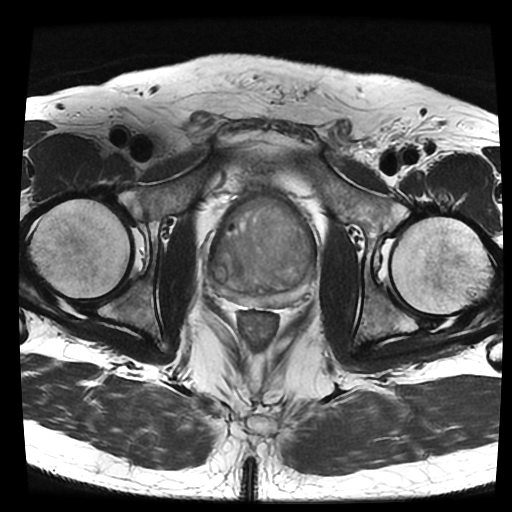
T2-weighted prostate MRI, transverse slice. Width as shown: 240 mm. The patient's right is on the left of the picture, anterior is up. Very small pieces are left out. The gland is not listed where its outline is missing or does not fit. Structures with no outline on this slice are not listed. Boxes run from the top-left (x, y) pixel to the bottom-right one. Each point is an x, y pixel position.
- The slice passes through the prostate at the mid-gland.
- Position of the prostate: box (205, 186) to (318, 310).
- Position of the central gland: (263, 249).
- Position of the periprostatic adipose tissue: (215, 197). It lies anterior to and on both sides of the gland, more on the right. In the midline the fat in front of the gland is 6 mm thick.
- The lesion is in the right posterior peripheral zone, at (211, 262). Size on this slice: 11 x 4 mm. Relative to the tissue around it, it is hypointense.